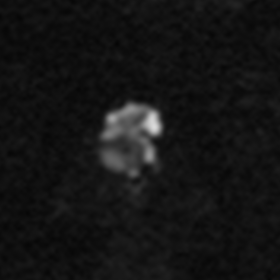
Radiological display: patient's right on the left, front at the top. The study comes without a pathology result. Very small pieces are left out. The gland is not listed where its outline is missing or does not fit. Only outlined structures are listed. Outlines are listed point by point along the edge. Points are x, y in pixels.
- Prostate MRI, high b-value DWI (b = 2000).
- Prostate gland: outline (133, 97) (165, 100) (179, 123) (166, 163) (150, 179) (127, 186) (111, 183) (100, 173) (90, 156) (90, 136) (103, 110).
- The lesion (left anterior gland): outline (145, 110) (159, 110) (163, 117) (163, 131) (159, 138) (145, 138) (141, 134) (141, 114). Relative to the tissue around it, it is markedly hyperintense.